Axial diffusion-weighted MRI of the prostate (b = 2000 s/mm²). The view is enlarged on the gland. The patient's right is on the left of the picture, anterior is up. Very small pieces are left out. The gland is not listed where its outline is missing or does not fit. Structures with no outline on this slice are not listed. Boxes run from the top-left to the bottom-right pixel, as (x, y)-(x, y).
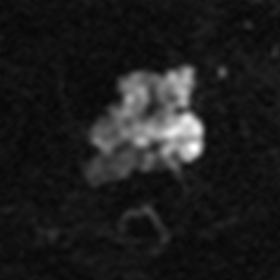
Findings: The lesion lies in the prostate region, left of the midline: box (154, 110)-(211, 164).